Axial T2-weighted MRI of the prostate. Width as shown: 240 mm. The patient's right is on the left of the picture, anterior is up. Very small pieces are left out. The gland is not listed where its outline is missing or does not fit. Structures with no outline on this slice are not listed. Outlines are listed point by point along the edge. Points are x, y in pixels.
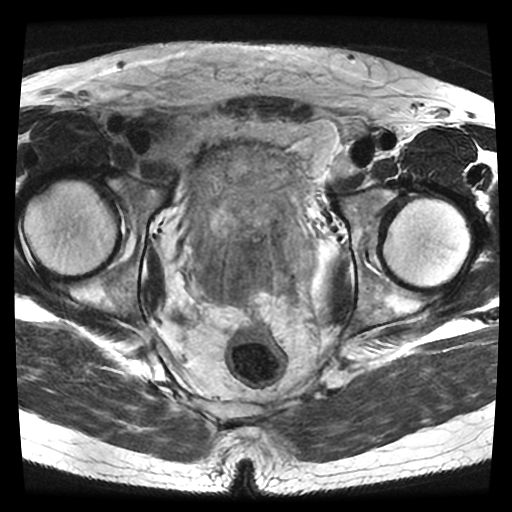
Findings: Prostate: outline (235, 183) (268, 187) (298, 206) (316, 259) (313, 289) (305, 303) (213, 308) (196, 296) (186, 272) (190, 229) (202, 202). The periprostatic fat appears in 2 pieces: outline (178, 182) (186, 182) (189, 187) (188, 225) (183, 243) (186, 278) (201, 306) (201, 317) (194, 326) (184, 360) (164, 341) (161, 330) (165, 271) (159, 252) (159, 232) (163, 209) (171, 202); outline (325, 171) (330, 206) (351, 261) (351, 279) (345, 323) (322, 347) (312, 307) (319, 256) (306, 221) (305, 199). It is outlined on both sides of the prostate. Fat-to-gland area ratio on this slice: about 0.7. The lesion lies in the gland on both sides of the midline: outline (269, 218) (283, 221) (291, 230) (288, 264) (299, 284) (297, 299) (270, 295) (213, 299) (199, 274) (205, 248) (214, 237) (229, 237). It measures 49 x 38 mm. It occupies about 45% of the gland on this slice. Relative to the tissue around it, it is mildly hypointense. The gland measures 61 mm transverse by 59 mm anteroposterior on this slice.